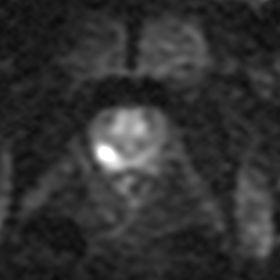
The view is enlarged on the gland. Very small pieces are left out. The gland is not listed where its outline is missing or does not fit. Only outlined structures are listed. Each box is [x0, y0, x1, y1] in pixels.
Findings: Axial diffusion-weighted MRI of the prostate (b = 1500 s/mm²). Prostate: box [82, 102, 179, 181]. The lesion lies in the right posterior gland: box [93, 138, 136, 170]. It is markedly hyperintense to the adjacent prostate tissue.